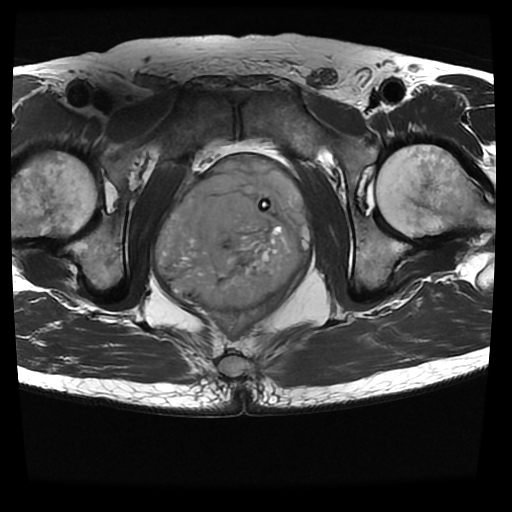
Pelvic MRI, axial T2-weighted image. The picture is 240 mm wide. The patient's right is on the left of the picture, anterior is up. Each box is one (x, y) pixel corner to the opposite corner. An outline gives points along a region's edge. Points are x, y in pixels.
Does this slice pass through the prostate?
Yes.
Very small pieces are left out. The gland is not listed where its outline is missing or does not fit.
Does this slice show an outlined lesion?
Yes, one.
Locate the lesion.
Box (160, 169) to (314, 305).
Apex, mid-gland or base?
Mid-gland.
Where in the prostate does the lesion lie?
In the gland on both sides of the midline.
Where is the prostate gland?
Box (153, 156) to (317, 334).
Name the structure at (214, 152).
The periprostatic adipose tissue.